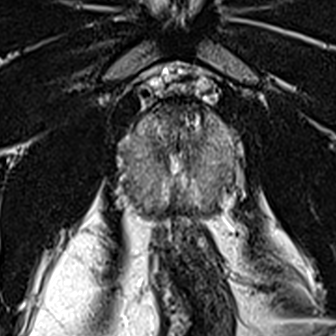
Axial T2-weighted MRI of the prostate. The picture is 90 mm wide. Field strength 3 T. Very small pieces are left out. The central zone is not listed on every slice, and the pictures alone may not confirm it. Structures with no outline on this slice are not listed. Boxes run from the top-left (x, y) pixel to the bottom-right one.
{"peripheral zone": "right box (124, 115) to (169, 210); left box (193, 110) to (236, 205)", "transition zone": "box (154, 115) to (204, 164)", "anterior fibromuscular stroma": "box (158, 98) to (199, 113)", "transition zone share": "about 25% of the gland's area"}